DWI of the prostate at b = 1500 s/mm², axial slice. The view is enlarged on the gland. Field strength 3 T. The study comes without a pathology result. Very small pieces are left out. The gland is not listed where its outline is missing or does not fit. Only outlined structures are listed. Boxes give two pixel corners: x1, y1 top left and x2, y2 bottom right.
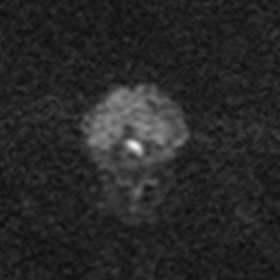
Findings: Prostate gland: box x1=81 y1=82 x2=194 y2=174. The lesion lies in the anterior gland on both sides of the midline: box x1=86 y1=89 x2=186 y2=142. It takes up about 40% of the gland's cross-section. It is hyperintense to the adjacent prostate tissue.